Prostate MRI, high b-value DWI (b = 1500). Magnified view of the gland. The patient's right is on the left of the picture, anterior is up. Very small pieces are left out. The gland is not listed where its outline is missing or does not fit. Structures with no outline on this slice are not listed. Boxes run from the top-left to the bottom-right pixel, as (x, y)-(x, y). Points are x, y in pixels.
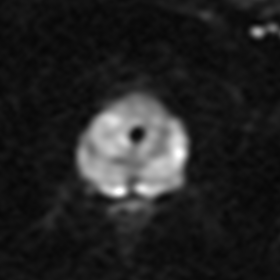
- Prostate: box (77, 86)-(192, 211).
- The lesion lies in the left side of the gland, in 2 parts on this slice, not all on that side: (117, 190); (159, 166). It is hyperintense to the adjacent prostate tissue.